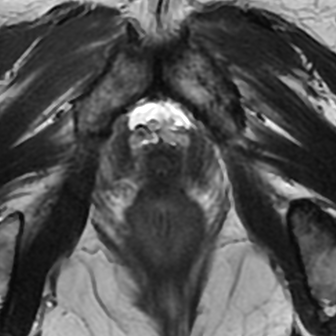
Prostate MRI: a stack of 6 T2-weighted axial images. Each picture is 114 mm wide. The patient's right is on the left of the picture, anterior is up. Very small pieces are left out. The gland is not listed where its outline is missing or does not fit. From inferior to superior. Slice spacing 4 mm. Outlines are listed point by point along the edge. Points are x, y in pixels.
Picture 1, apex. Periprostatic fat: outline (144, 97) (180, 99) (196, 117) (196, 124) (193, 126) (140, 125) (128, 127) (128, 113) (131, 106).
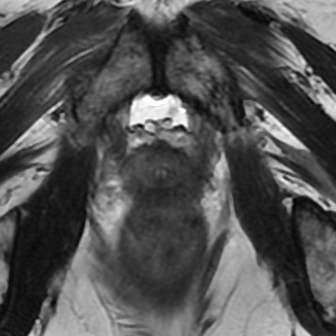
Picture 2, apex. Periprostatic fat: outline (142, 91) (157, 99) (180, 93) (190, 127) (129, 127) (127, 109).
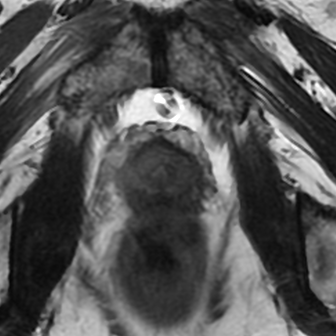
Picture 3, mid-gland. Periprostatic fat: outline (124, 87) (168, 87) (188, 92) (210, 110) (235, 143) (235, 155) (229, 163) (232, 205) (222, 222) (220, 263) (206, 231) (207, 212) (218, 198) (218, 182) (204, 142) (169, 118) (155, 118) (134, 125) (131, 123) (117, 133) (110, 142) (99, 175) (103, 195) (125, 214) (121, 256) (104, 266) (76, 264) (84, 237) (81, 215) (83, 162) (94, 141) (94, 120). The lesion lies in the posterior gland on both sides of the midline: outline (129, 188) (157, 190) (166, 194) (175, 194) (182, 190) (199, 190) (199, 202) (188, 202) (178, 206) (136, 208) (127, 201).
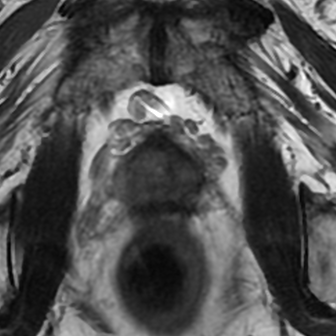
Picture 4, mid-gland. The periprostatic fat is at outline (163, 86) (202, 91) (239, 142) (246, 158) (242, 222) (226, 208) (221, 174) (201, 147) (180, 133) (147, 132) (133, 138) (110, 168) (116, 207) (106, 238) (100, 245) (80, 242) (69, 225) (84, 195) (76, 184) (90, 148) (84, 125) (119, 90). The lesion is in the posterior gland on both sides of the midline, at outline (191, 180) (196, 184) (196, 196) (186, 208) (155, 212) (130, 206) (146, 190) (178, 187).
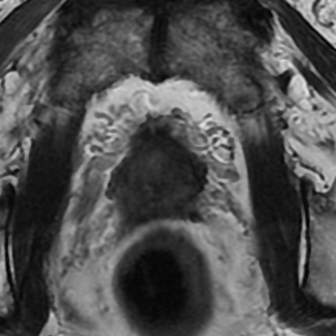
Picture 5. The periprostatic fat is at outline (125, 76) (181, 79) (241, 135) (258, 230) (253, 291) (217, 262) (204, 236) (204, 157) (180, 127) (157, 118) (137, 131) (106, 186) (113, 216) (108, 242) (74, 278) (49, 288) (79, 117) (99, 86). The lesion is in the prostate region, across the midline, at outline (185, 180) (197, 180) (200, 182) (200, 187) (186, 202) (182, 210) (158, 219) (128, 218) (136, 204).
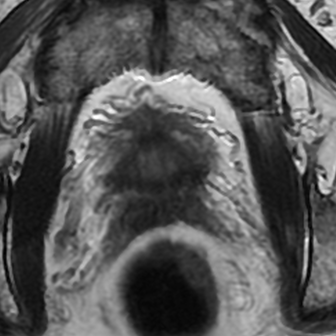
Picture 6. Periprostatic fat: outline (132, 68) (157, 76) (172, 72) (205, 76) (231, 99) (262, 195) (272, 260) (246, 245) (203, 231) (202, 214) (213, 203) (222, 180) (217, 140) (180, 115) (146, 110) (118, 114) (108, 128) (109, 164) (101, 178) (102, 201) (128, 233) (127, 239) (92, 270) (80, 289) (51, 289) (54, 231) (61, 220) (55, 159) (62, 118) (98, 90) (109, 74). The lesion lies in the prostate region, across the midline: outline (203, 172) (207, 172) (206, 182) (193, 197) (192, 209) (181, 216) (158, 221) (136, 221) (126, 216) (123, 184) (149, 184) (164, 191).
Largest cross-section on picture 6: 38 x 39 mm (transverse x anteroposterior). The lesion: prostate region, across the midline, outlined on pictures 3 to 6, largest on picture 6 (31 x 14 mm), about 2.9 mL. Outlined periprostatic fat: about 30 mL, or 1.6 times the gland's volume.